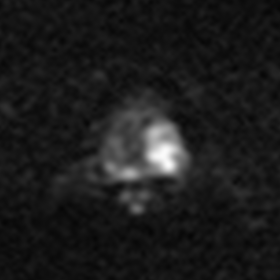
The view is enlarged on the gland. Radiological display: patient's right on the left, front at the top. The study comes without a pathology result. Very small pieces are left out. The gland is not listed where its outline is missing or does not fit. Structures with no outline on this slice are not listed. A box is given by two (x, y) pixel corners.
Axial diffusion-weighted MRI of the prostate (b = 1500 s/mm²). Position of the prostate gland: box (94, 93)-(197, 185). The lesion lies in the left side of the gland: box (138, 122)-(186, 177). It takes up about 25% of the gland's cross-section. It is markedly hyperintense to the adjacent prostate tissue.